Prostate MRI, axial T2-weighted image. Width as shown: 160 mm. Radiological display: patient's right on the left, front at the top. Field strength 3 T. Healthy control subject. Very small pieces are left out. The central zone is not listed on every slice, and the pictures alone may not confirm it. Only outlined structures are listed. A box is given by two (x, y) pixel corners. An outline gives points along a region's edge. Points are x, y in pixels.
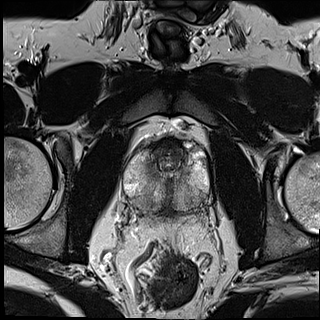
{"peripheral zone (PZ)": "box (123, 141)-(210, 212)", "transition zone": "box (154, 143)-(188, 175)", "central zone": "outline (148, 163) (152, 163) (166, 175) (180, 173) (184, 165) (189, 165) (190, 171) (187, 177) (182, 179) (181, 182) (171, 184) (154, 178) (146, 170)", "anterior fibromuscular stroma (AFMS)": "outline (165, 137) (178, 138) (182, 140) (183, 144) (176, 144) (174, 142) (166, 142) (162, 145) (157, 146) (154, 149) (149, 147) (151, 142) (162, 140)", "transition zone share": "about 15% of the gland's area", "peripheral zone signal": "hyperintense to the transition zone"}